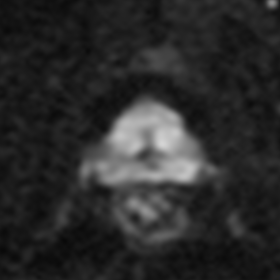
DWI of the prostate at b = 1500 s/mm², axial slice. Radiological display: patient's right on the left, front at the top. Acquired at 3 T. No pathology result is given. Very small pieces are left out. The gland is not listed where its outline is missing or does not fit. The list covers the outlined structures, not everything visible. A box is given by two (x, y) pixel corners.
Findings: Prostate: box (86, 90)-(211, 189). The lesion lies in the gland on both sides of the midline: box (105, 106)-(192, 162). It takes up about 40% of the gland's cross-section.